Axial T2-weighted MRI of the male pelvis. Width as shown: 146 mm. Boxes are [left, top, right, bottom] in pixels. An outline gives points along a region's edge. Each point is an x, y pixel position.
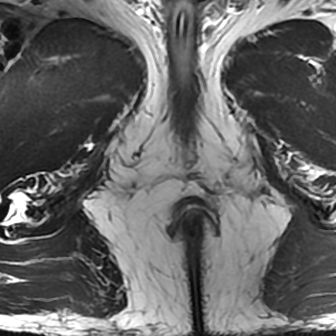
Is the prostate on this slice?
No. The slice lies below the apex of the gland.